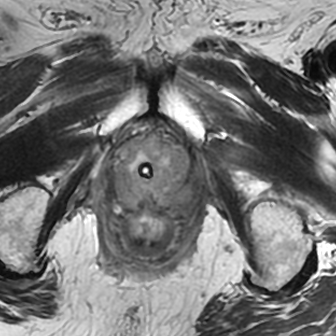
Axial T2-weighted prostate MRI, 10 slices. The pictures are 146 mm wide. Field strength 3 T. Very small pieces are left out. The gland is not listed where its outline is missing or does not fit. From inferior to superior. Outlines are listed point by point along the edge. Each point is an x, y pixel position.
Picture 1, apex. Prostate gland: outline 150,114 168,116 185,128 209,159 213,192 188,225 167,224 153,210 116,217 106,206 102,161 124,132. Lesion 1 is in the left side of the gland, crossing the midline, in 2 parts on this slice, at outline 152,130 165,132 165,148 159,160 147,159 141,153 141,141; outline 196,152 200,153 205,168 199,205 187,220 171,220 166,214 167,205 175,189 187,178.
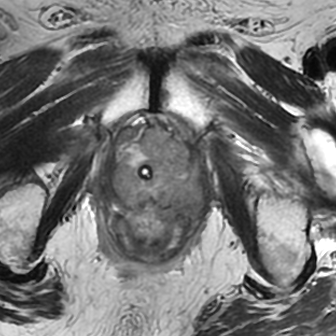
Picture 2, apex. The prostate gland is at outline 164,109 188,113 212,153 210,210 191,234 172,231 155,219 115,215 102,184 105,152 119,131 142,110. Lesion 1 lies in the left side of the gland, in 2 parts on this slice: outline 149,124 165,126 183,139 189,150 187,172 171,172 143,151 143,129; outline 195,157 201,159 204,172 204,213 191,228 182,229 163,218 160,211 174,200 188,179.
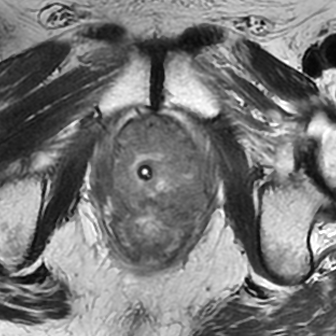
Picture 3, apex. Prostate gland: outline 154,106 193,123 219,161 215,209 206,224 190,233 169,232 149,218 128,213 105,188 102,159 114,128. Lesion 1 lies in the left side of the gland, crossing the midline, in 2 parts on this slice: outline 152,113 174,117 194,138 197,154 188,173 173,171 159,154 138,153 120,143 119,129 126,122; outline 191,180 206,182 209,192 201,221 192,229 160,222 150,199.
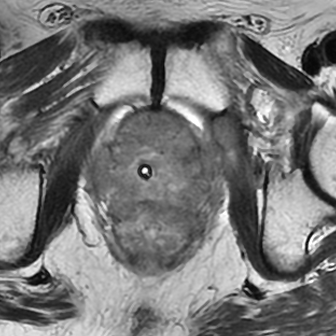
Picture 4, mid-gland. Prostate gland: outline 153,103 178,109 205,133 232,146 229,187 213,218 152,214 119,223 95,199 91,166 100,137 130,109. Lesion 1 lies in the gland on both sides of the midline: outline 153,108 185,119 201,136 217,141 224,148 227,165 210,193 201,192 173,174 146,146 140,149 128,167 113,161 108,144 123,121 138,111.
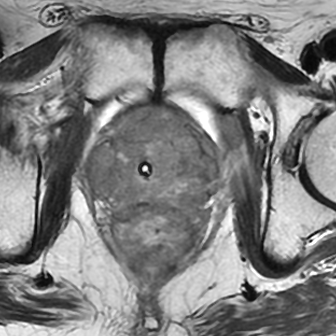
Picture 5, mid-gland. The prostate gland is at outline 152,97 186,107 218,140 229,164 227,187 210,207 191,219 160,213 111,223 90,203 79,167 90,139 106,121. Lesion 1 lies in the gland on both sides of the midline, in 2 parts on this slice: outline 104,139 118,148 113,170 118,189 109,201 101,201 91,192 86,175 88,154; outline 151,103 172,108 191,119 218,148 220,177 215,194 206,194 194,177 178,173 176,155 168,143 157,139 125,140 118,134 119,122 126,113.
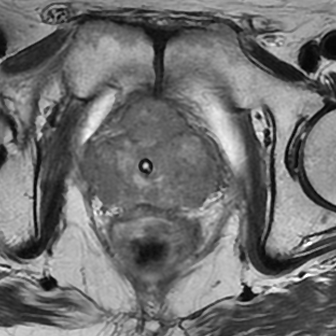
Picture 6, mid-gland. The prostate gland is at outline 137,90 164,91 189,106 220,139 236,172 227,201 190,220 155,210 114,220 88,201 73,170 74,148 118,101. Lesion 1 is in the gland on both sides of the midline, in 3 parts on this slice, at outline 95,139 109,140 120,153 121,193 114,208 100,204 80,175 80,161; outline 147,93 162,95 185,111 189,133 158,149 127,145 117,116; outline 206,157 214,159 219,169 217,193 200,206 181,205 177,199 179,170.
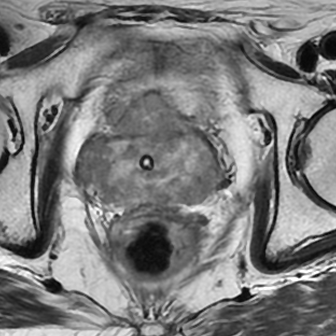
Picture 7, mid-gland. Position of the prostate gland: outline 148,90 164,94 217,147 232,184 215,203 114,215 79,194 70,166 80,140 106,124 127,101. Lesion 1 lies in the gland on both sides of the midline, in 3 parts on this slice: outline 97,131 107,133 114,146 111,180 120,185 120,194 111,204 89,196 73,175 79,146; outline 149,94 162,96 184,117 189,123 188,133 160,144 144,143 119,133 122,113; outline 207,161 220,171 219,188 203,203 184,202 179,190 186,176.
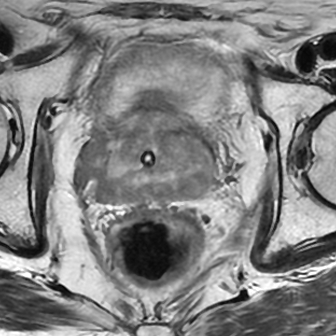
Picture 8, base. Position of the prostate gland: outline 147,105 188,112 211,132 227,169 223,194 204,204 81,205 70,188 72,155 80,144. Lesion 1 (gland on both sides of the midline, in 2 parts on this slice): outline 106,133 110,153 108,191 101,202 90,202 74,189 74,166 88,142; outline 163,128 194,133 212,152 212,168 203,171 209,184 201,198 188,200 178,194 180,179 197,170 180,167 165,156 159,146 159,132.
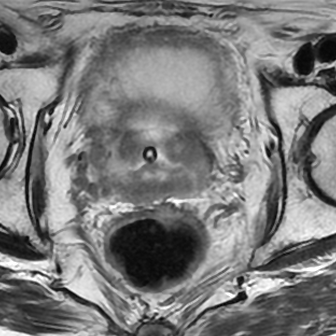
Picture 9, base. Position of the prostate gland: outline 133,109 156,109 209,139 221,161 214,191 184,205 146,207 110,206 89,193 80,170 87,135. Lesion 1 is in the gland on both sides of the midline, in 2 parts on this slice, at outline 104,125 116,130 116,140 111,146 109,165 97,172 89,162 88,139; outline 180,131 194,132 206,145 201,166 180,168 165,158 165,142. Lesion 2 (prostate region, across the midline): outline 136,178 170,180 175,192 162,201 130,202 126,187.
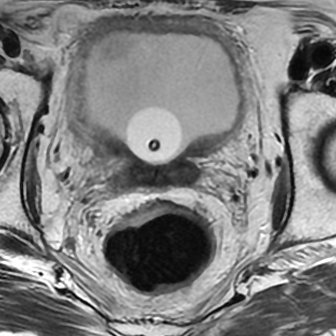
Picture 10. Lesion 3 lies in the prostate region, across the midline: outline 176,158 200,161 204,166 203,179 184,191 133,189 125,181 125,169 130,162 165,163.
The gland measures 70 x 56 x 44 mm (transverse x anteroposterior x craniocaudal), with an outlined volume of about 84 mL. Lesion 1 is in the gland on both sides of the midline, apex to base, on pictures 1 to 9, about 30 mL; mildly hypointense to the adjacent tissue on picture 6. Lesion 2: prostate region, across the midline, base, outlined on picture 9 (22 x 10 mm), about 0.7 mL; mildly hypointense to the adjacent tissue. Lesion 3 is in the prostate region, across the midline, on picture 10 (35 x 14 mm), about 1.6 mL.